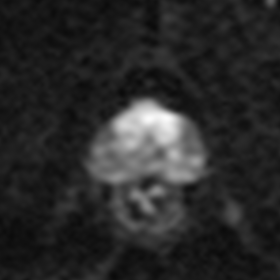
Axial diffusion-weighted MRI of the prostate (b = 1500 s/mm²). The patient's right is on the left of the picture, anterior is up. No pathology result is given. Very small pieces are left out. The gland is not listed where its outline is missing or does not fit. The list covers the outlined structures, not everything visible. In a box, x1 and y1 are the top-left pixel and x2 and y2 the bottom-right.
Position of the prostate: box x1=79 y1=79 x2=211 y2=192. The lesion lies in the gland on both sides of the midline: box x1=109 y1=90 x2=188 y2=158. It takes up about 40% of the gland's cross-section. It is markedly hyperintense to the adjacent prostate tissue.